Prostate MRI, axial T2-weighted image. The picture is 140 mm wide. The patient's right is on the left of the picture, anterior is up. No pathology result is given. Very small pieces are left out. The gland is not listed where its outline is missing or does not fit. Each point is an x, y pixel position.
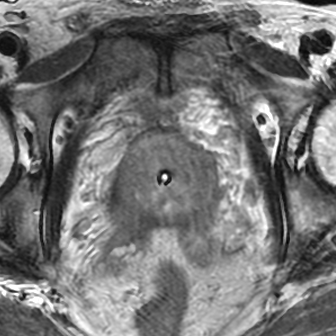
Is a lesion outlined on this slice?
Yes, one.
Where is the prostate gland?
(165, 180).
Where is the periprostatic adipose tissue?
(200, 108).
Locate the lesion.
(138, 222).
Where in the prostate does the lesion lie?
In the right posterior gland.
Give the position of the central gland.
(177, 175).
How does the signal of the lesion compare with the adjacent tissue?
Mildly hypointense.